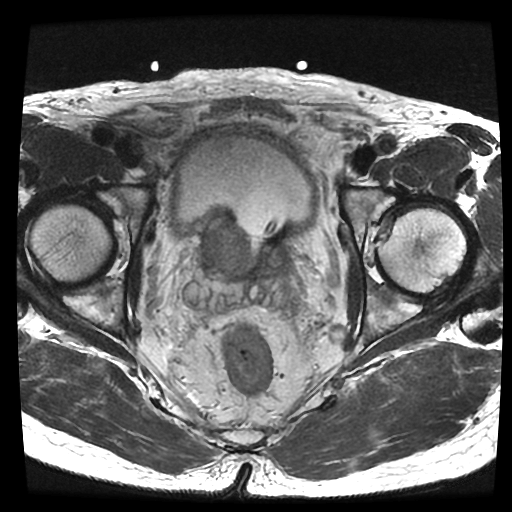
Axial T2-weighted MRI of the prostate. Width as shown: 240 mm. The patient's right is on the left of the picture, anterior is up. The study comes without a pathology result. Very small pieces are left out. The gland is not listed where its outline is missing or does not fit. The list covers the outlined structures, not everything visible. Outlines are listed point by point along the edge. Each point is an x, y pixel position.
The slice passes through the prostate at the base. The prostate is at outline 218,215 241,226 256,247 285,241 292,255 290,273 249,286 222,285 211,279 201,265 202,241 208,221. This slice has no outlined lesion. The gland measures 43 mm transverse by 33 mm anteroposterior on this slice.